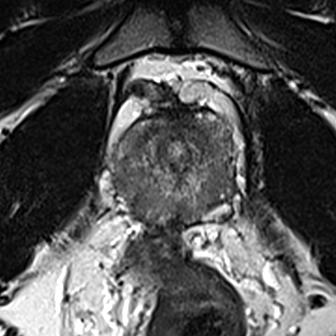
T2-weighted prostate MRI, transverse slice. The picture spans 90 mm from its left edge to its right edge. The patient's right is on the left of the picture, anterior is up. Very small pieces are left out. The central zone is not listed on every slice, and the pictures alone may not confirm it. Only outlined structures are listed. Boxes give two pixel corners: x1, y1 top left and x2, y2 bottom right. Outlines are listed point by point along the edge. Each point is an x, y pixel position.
{"peripheral zone": "right box x1=117 y1=125 x2=167 y2=220; left outline 202,117 215,119 229,133 233,142 235,187 223,203 206,214 197,214 194,198 204,186 212,183 220,164 220,149 201,130 199,120", "transition zone": "box x1=151 y1=132 x2=218 y2=196", "central zone": "box x1=157 y1=201 x2=197 y2=226", "anterior fibromuscular stroma": "box x1=153 y1=117 x2=195 y2=130", "gland size": "31 x 29 mm (transverse x anteroposterior)", "transition zone share": "about 35% of the gland's area"}